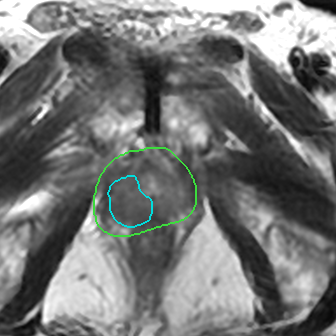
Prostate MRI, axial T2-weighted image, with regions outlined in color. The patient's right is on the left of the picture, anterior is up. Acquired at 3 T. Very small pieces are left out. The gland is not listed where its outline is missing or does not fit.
Outlined in green: the prostate gland. Cyan: a lesion in the right side of the gland.